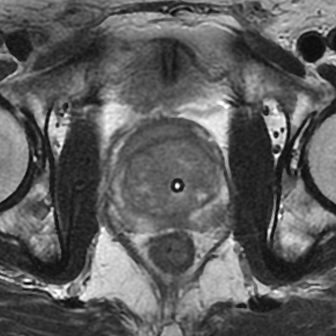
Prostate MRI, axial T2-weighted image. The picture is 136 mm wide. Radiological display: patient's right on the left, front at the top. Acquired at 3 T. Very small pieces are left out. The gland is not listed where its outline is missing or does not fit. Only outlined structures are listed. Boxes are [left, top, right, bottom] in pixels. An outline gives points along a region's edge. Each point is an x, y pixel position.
- The slice passes through the prostate at the mid-gland.
- Position of the prostate gland: box [109, 118, 236, 235].
- Position of the central gland: box [122, 123, 218, 216].
- Position of the periprostatic adipose tissue: outline 103,99 130,104 143,111 205,99 236,102 238,112 234,118 233,177 227,172 221,152 202,124 181,119 156,118 128,139 117,157 116,169 102,199 95,205 95,115. It is outlined anterior to and on both sides of the prostate, more on the right. In the midline the fat in front of the gland is 5 mm thick.
- Lesion 1 (right central gland): outline 171,129 187,129 192,142 170,149 148,150 164,165 171,203 161,209 142,208 128,193 127,176 132,169 130,156 143,148 147,139. Size on this slice: 37 x 21 mm.
- Lesion 2 (left posterior peripheral zone): box [198, 199, 234, 228]. It measures 17 x 11 mm.
- The central gland makes up about 60% of the gland's cross-section.